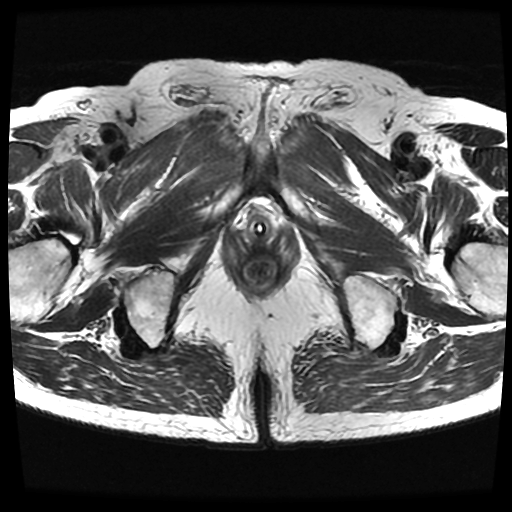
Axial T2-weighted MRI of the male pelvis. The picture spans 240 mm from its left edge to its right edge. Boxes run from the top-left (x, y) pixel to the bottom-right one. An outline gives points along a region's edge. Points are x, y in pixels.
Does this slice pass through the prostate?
This slice does not pass through the prostate. The slice lies below the apex of the gland.